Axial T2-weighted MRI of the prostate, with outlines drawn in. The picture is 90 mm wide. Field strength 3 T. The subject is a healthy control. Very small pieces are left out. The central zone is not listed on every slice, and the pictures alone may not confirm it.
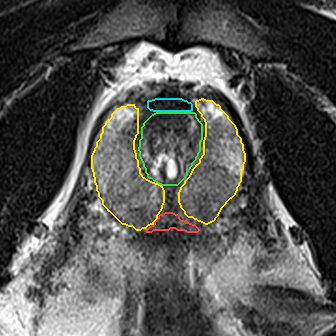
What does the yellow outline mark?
The peripheral zone.
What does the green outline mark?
The transition zone (TZ).
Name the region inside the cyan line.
The anterior fibromuscular stroma (AFMS).
The peripheral zone has higher T2 signal than the transition zone.